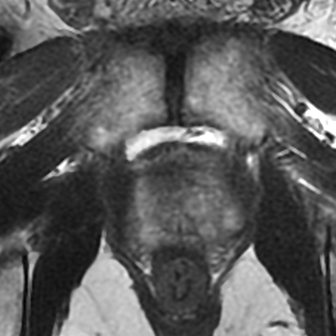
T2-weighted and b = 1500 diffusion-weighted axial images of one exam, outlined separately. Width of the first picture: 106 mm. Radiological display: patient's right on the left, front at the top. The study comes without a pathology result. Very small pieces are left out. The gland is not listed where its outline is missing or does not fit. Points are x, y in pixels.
T2: lesion at (166, 165).
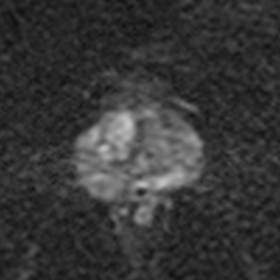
DWI: lesion at (117, 136).
The lesion outlined on T2 is in the right anterior gland and measures 18 x 12 mm. The lesion outlined on DWI is in the right anterior gland. Signal: mildly hypointense on T2, hyperintense on DWI.